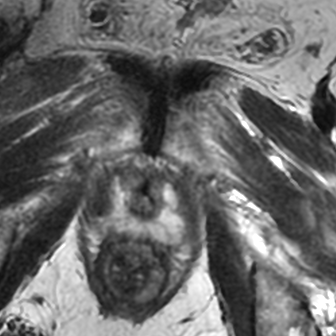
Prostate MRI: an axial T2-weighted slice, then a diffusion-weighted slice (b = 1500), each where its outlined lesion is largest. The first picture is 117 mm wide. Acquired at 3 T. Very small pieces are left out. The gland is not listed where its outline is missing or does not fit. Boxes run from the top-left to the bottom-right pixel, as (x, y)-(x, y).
T2: lesion at box (118, 161)-(166, 200).
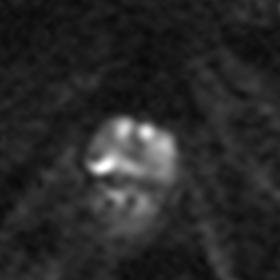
DWI: lesion at box (85, 111)-(161, 179).
The lesion outlined on T2 is in the anterior gland on both sides of the midline and measures 18 x 12 mm. The lesion outlined on DWI is in the right side of the gland, crossing the midline.